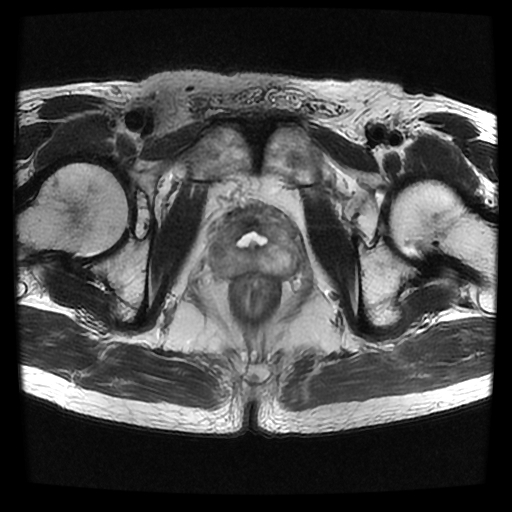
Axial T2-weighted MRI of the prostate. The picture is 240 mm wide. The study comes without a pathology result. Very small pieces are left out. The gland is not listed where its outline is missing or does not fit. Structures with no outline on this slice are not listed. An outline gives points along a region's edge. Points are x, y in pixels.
{"level": "mid-gland", "prostate": "outline 253,200 279,210 302,237 302,260 287,280 257,274 226,279 212,265 212,239 223,218 231,208", "central gland": "outline 243,206 269,210 282,219 290,236 285,254 257,262 231,257 224,229", "periprostatic fat": "outline 237,172 242,172 243,175 277,173 296,192 313,233 315,255 327,280 325,289 300,291 294,287 308,257 304,234 294,214 288,208 272,201 263,200 237,203 224,211 216,220 207,234 207,249 212,268 221,285 214,291 200,291 191,286 187,277 188,263 198,238 207,200 215,183 222,176; anterior to and on both sides of the gland", "lesion 1": "right anterior central gland; outline 245,214 260,219 259,234 235,231 236,220; 12 x 8 mm; hypointense to the adjacent tissue", "lesion 2": "right posterior peripheral zone; outline 216,241 227,246 229,256 224,260 216,260 212,257; 9 x 7 mm; mildly hypointense to the adjacent tissue", "gland size": "43 x 37 mm (transverse x anteroposterior)"}